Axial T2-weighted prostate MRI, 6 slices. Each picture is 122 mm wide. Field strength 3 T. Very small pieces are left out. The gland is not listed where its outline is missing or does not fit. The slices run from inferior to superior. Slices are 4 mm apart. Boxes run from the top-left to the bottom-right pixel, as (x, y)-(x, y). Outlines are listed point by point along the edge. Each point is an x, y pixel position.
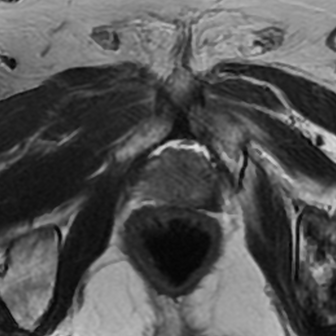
Picture 1, apex. The lesion is in the left posterior gland, at box (187, 180)-(216, 208).
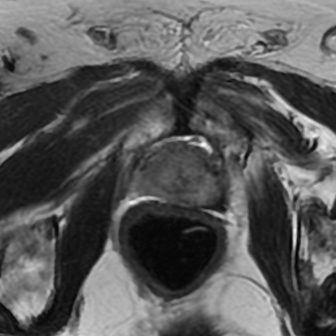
Picture 2, apex. The lesion is in the left side of the gland, at box (179, 164)-(224, 207).
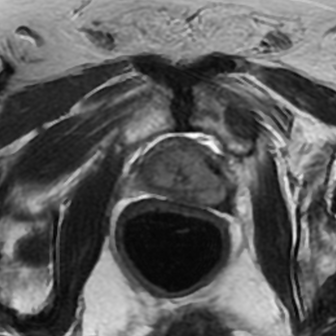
Picture 3, mid-gland. The lesion lies in the left side of the gland: box (180, 152)-(231, 211).
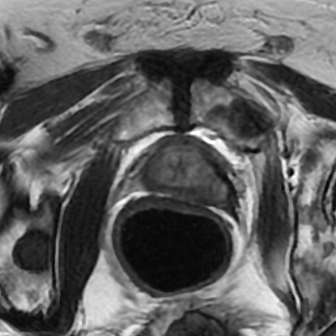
Picture 4, mid-gland. The lesion lies in the left side of the gland: box (178, 148)-(233, 210).
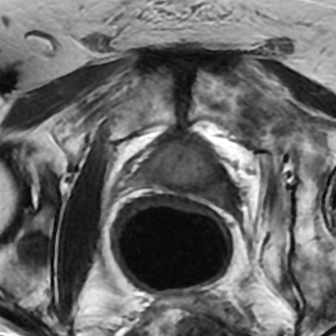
Picture 5, base. The central gland is at box (149, 139)-(210, 189). The lesion is in the left posterior gland, at outline (213, 165) (221, 167) (235, 190) (236, 210) (234, 215) (215, 200) (203, 198) (197, 194) (197, 190) (211, 181).
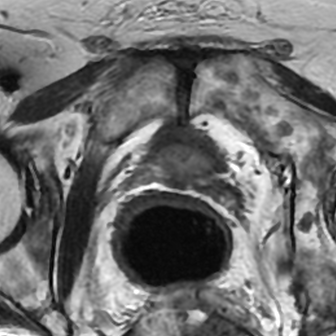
Picture 6, base. Position of the prostate: box (144, 125)-(223, 176).
- Prostate: 46 mm transverse, 34 mm anteroposterior, 24 mm craniocaudal; outlined volume about 15 mL.
- The lesion: left side of the gland, apex to base, outlined on pictures 1 to 5, about 3.6 mL; mildly hypointense to the adjacent tissue on picture 4.
- Outlined periprostatic adipose tissue: about 7.3 mL, or 0.5 times the gland's volume.